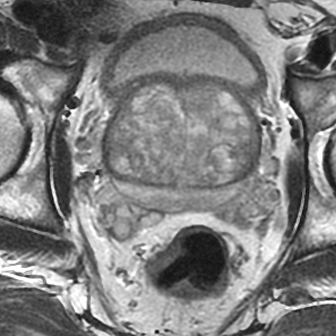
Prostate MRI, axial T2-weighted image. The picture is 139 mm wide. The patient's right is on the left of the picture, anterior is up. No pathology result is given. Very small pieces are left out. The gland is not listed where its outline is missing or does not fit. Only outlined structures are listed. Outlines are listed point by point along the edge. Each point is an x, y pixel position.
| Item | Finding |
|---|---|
| Prostate | outline 188,73 222,77 251,98 267,128 257,179 240,199 199,214 129,209 94,161 102,112 140,79 156,74 179,79 |
| Central gland | outline 193,76 227,83 253,109 262,134 255,169 237,183 206,191 169,191 112,178 102,160 111,107 146,80 169,79 182,87 |
| Lesion | none outlined |